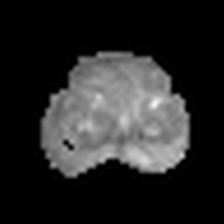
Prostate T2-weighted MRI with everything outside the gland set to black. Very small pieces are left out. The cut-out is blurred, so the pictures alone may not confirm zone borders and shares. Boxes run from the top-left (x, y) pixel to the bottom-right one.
Picture 1. The central gland is at box (59, 52) to (176, 150).
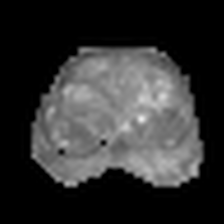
Picture 2. Central gland: box (45, 47) to (194, 154).
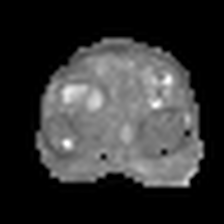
Picture 3. Central gland: box (41, 38) to (194, 159).
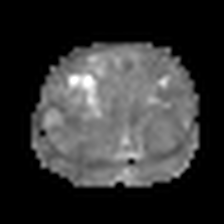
Picture 4. Position of the central gland: box (41, 43) to (199, 164).
- The central gland accounts for about 70% of the outlined gland volume.
- About 30% of the outlined gland is peripheral zone.